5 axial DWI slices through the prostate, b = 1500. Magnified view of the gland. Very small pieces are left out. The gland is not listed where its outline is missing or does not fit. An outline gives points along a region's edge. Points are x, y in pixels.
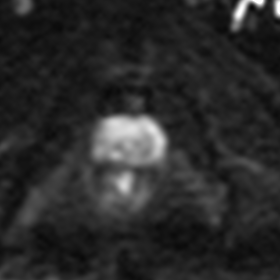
Picture 1. Prostate gland: outline 107,110 144,110 170,122 171,141 159,167 130,168 92,156 88,134.
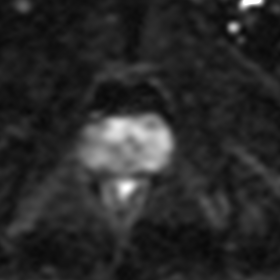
Picture 2. The prostate gland is at outline 115,107 155,114 167,122 178,139 173,171 103,171 83,168 67,156 63,137 74,118 85,110.
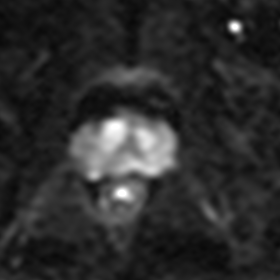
Picture 3. Prostate gland: outline 122,100 181,115 188,129 188,170 153,186 72,186 56,170 60,129 99,104.
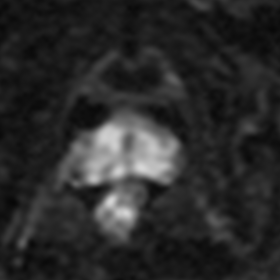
Picture 4. Position of the prostate gland: outline 100,91 163,103 193,126 197,182 180,208 108,205 83,212 59,189 55,162 67,122 88,97. The lesion (gland on both sides of the midline): outline 103,109 128,115 133,152 173,149 182,158 182,185 174,193 129,187 112,187 94,198 77,192 84,122.
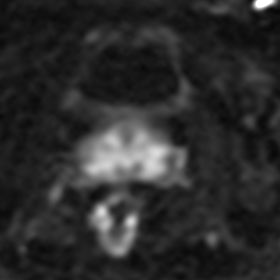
Picture 5. Prostate gland: outline 97,113 140,113 160,124 187,128 197,150 193,188 171,205 78,204 59,178 58,150 68,129. The lesion is in the gland on both sides of the midline, at outline 151,139 174,141 173,178 157,186 137,186 129,179 110,186 78,182 81,158 96,143 140,146.
- The gland's cross-section is largest on picture 4.
- The lesion is in the gland on both sides of the midline, on pictures 4 to 5, largest on picture 4; markedly hyperintense to the adjacent tissue on picture 4.